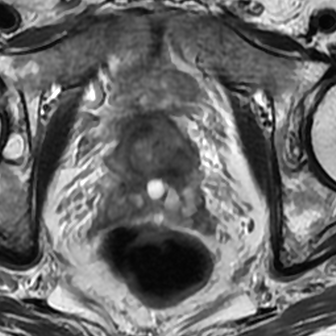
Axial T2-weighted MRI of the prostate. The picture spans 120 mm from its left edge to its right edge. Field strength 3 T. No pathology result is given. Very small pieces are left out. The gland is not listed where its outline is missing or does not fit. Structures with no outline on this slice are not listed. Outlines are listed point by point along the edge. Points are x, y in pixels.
- Prostate gland: outline 146,109 171,112 205,149 204,181 170,205 117,197 104,181 104,154 125,121.
- The periprostatic adipose tissue appears in 2 pieces: outline 82,97 107,100 117,108 128,106 134,113 113,131 103,160 99,201 89,225 90,231 100,238 100,258 75,265 54,243 43,216 43,201 67,150; outline 221,96 232,104 242,148 266,199 265,234 247,259 208,208 207,147 182,120. It is outlined on both sides of the prostate.
- The lesion (left posterior gland): outline 182,147 196,164 191,176 174,176 169,173 170,159. Size on this slice: 11 x 10 mm. Relative to the tissue around it, it is mildly hypointense.
- The gland measures 36 mm transverse by 33 mm anteroposterior on this slice.